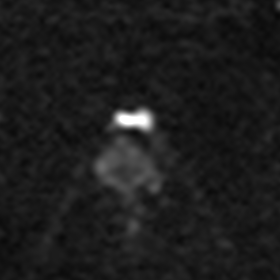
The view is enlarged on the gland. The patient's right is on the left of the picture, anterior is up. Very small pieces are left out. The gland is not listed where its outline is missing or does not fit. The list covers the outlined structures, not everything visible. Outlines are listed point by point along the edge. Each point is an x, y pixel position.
Prostate MRI, high b-value DWI (b = 1500). Position of the prostate: outline 123,99 152,103 161,115 169,188 152,205 110,205 98,201 86,185 86,150 97,138 97,117. The lesion is in the anterior gland on both sides of the midline, at outline 123,99 152,103 161,115 161,132 110,133 102,129 98,115 110,103. It takes up about 25% of the gland's cross-section. It is markedly hyperintense to the adjacent prostate tissue.